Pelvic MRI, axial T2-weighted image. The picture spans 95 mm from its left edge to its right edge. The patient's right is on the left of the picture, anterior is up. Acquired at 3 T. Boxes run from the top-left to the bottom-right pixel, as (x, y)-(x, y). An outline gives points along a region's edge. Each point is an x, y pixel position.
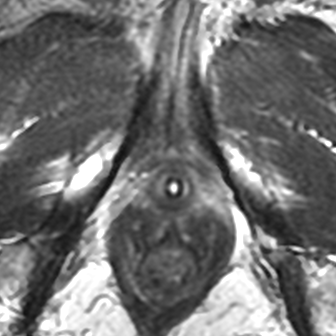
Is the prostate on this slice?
No. The slice is inferior to the prostate apex.